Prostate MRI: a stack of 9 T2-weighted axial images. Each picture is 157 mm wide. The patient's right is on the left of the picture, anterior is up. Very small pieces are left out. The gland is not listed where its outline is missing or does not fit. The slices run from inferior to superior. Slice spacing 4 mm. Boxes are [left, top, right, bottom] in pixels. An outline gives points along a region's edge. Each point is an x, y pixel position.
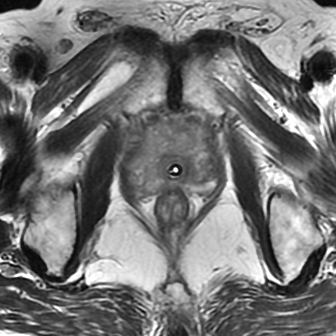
Picture 1, apex. Lesion 1 lies in the left anterior gland, crossing the midline: box [152, 113, 204, 147]. Lesion 2 is in the left posterior gland, at box [191, 151, 222, 186].
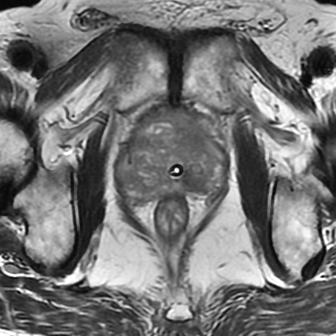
Picture 2, apex. Lesion 1 is in the left anterior gland, crossing the midline, at outline 166,105 173,108 185,107 194,114 206,134 206,145 203,148 185,149 180,146 174,138 170,122 153,124 145,122 147,115. Lesion 2 (left posterior gland): box [183, 160, 216, 198].
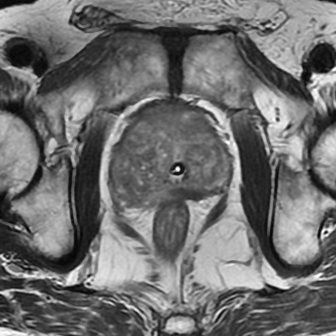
Picture 3, apex. Lesion 1 is in the anterior gland on both sides of the midline, at box [142, 105, 215, 142]. Lesion 2 is in the left posterior gland, crossing the midline, at box [163, 184, 211, 204].
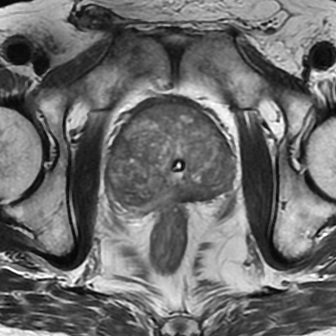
Picture 4, mid-gland. Lesion 1 is in the anterior gland on both sides of the midline, at box [138, 102, 208, 134]. Lesion 2 lies in the left posterior gland: box [178, 182, 214, 204]. Lesion 3 (right anterior gland): box [110, 133, 130, 159].
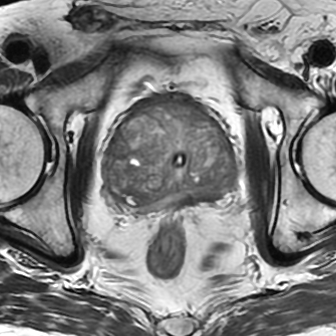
Picture 5, mid-gland. Position of the central gland: box [109, 102, 226, 205]. Lesion 1 lies in the left anterior central gland: outline 165,106 181,106 185,108 200,118 204,127 202,129 194,128 183,121 174,119 165,111.
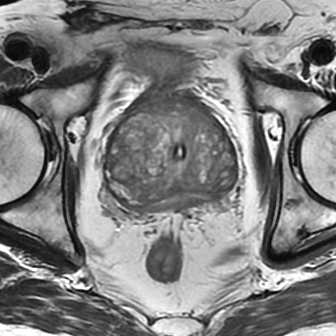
Picture 6, mid-gland. The central gland is at box [107, 101, 238, 208].
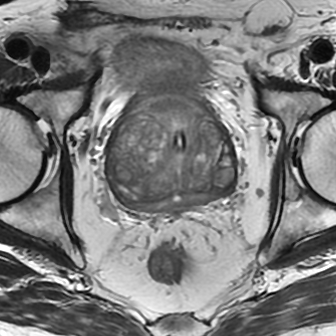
Picture 7. Position of the central gland: box [109, 100, 236, 202].
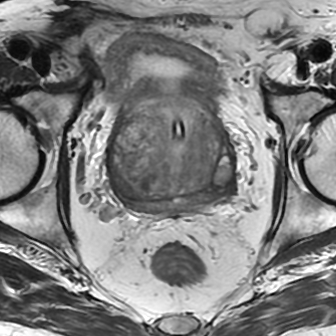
Picture 8. Position of the central gland: box [112, 104, 224, 202].
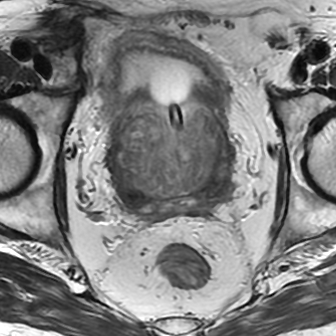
Picture 9. The central gland is at box [116, 109, 223, 202].
Summary: Largest cross-section: about 68 x 61 mm (transverse x anteroposterior). Lesion 1: left anterior gland, crossing the midline, apex to mid-gland, outlined on pictures 1 to 5, largest on picture 3 (35 x 17 mm), about 5.5 mL; mildly hypointense to the adjacent tissue on picture 3. Lesion 2: left posterior gland, apex to mid-gland, outlined on pictures 1 to 4, about 2.7 mL. Lesion 3 is in the right anterior gland, mid-gland, on picture 4 (13 x 9 mm), about 0.3 mL; hypointense to the adjacent tissue.